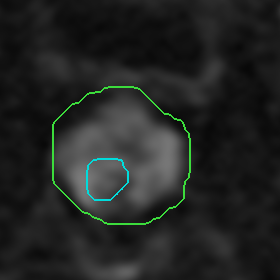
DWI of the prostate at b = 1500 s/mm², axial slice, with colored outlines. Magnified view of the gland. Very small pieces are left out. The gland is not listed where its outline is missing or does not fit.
Green: the prostate gland. Cyan: a lesion in the right posterior gland.